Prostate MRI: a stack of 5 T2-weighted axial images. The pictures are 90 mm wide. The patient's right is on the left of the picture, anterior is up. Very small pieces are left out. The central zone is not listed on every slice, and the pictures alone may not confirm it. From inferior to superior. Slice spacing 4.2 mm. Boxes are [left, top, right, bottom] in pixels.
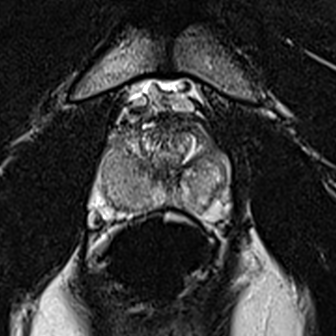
Picture 1. Peripheral zone (PZ): box [103, 149, 223, 214].
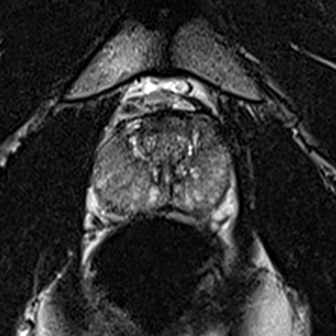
Picture 2. Transition zone (TZ): box [131, 125, 195, 166].
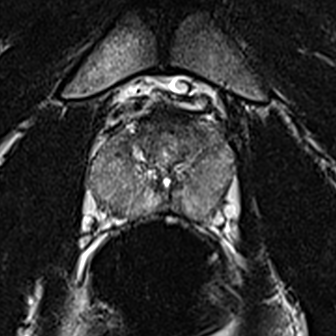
Picture 3. The transition zone (TZ) is at box [137, 125, 200, 181].
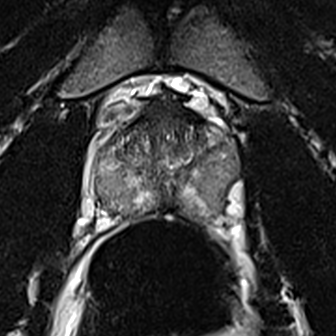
Picture 4. The transition zone (TZ) is at box [127, 125, 200, 179].
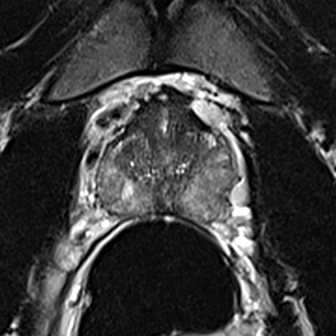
Picture 5. The transition zone (TZ) is at box [133, 136, 200, 184].
- At its widest the gland measures about 38 mm transverse by 29 mm anteroposterior.
- The transition zone accounts for about 25% of the outlined gland volume.